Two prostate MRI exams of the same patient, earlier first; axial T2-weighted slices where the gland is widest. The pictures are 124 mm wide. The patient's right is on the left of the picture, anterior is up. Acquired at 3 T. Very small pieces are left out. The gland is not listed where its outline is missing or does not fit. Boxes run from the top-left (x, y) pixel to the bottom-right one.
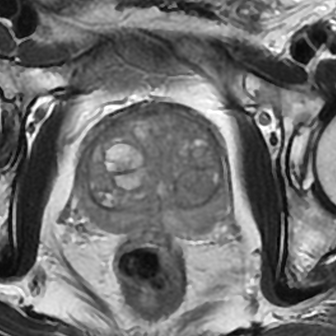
The prostate is at box (76, 106) to (232, 241).
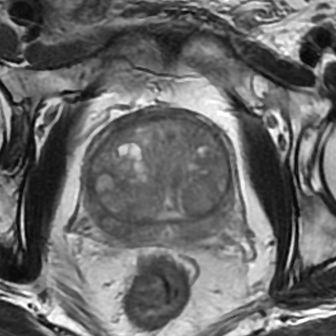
Position of the prostate: box (79, 104) to (238, 249).
The gland's cross-section: 58 x 50 mm, then 59 x 53 mm (transverse x anteroposterior).